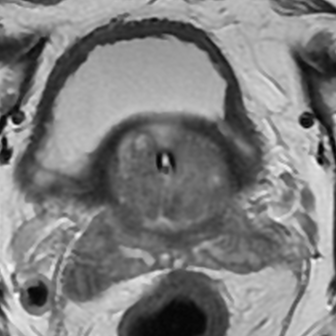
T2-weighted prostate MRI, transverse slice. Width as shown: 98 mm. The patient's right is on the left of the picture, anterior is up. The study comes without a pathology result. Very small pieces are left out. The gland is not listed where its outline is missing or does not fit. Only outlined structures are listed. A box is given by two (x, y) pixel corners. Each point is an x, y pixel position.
- This slice is at the base.
- Position of the prostate: box (108, 118)-(231, 235).
- Position of the central gland: (171, 180).
- No lesion is outlined on this slice.